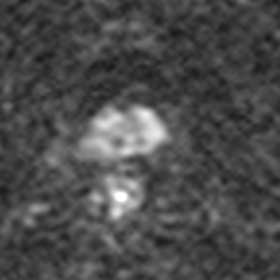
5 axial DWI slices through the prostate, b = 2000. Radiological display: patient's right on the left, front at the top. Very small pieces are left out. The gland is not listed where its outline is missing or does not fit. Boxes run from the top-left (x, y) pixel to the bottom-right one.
Picture 1. The prostate gland is at box (83, 104) to (172, 166).
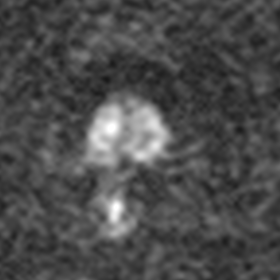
Picture 2. Prostate gland: box (90, 92) to (172, 174).
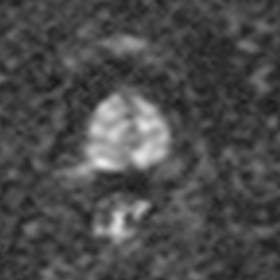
Picture 3. Position of the prostate gland: box (75, 88) to (180, 181).
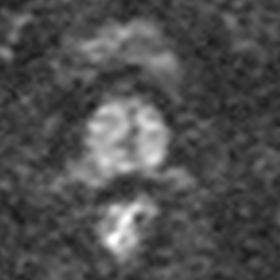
Picture 4. Prostate gland: box (83, 88) to (180, 189).
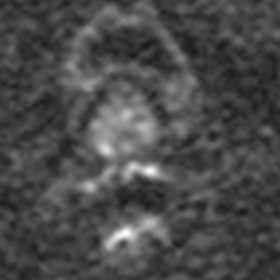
Picture 5. The prostate gland is at box (75, 65) to (172, 205). The lesion is in the prostate region, across the midline, at box (75, 154) to (172, 205).
{"gland": "largest cross-section on picture 5", "lesion": "prostate region, across the midline; picture 5"}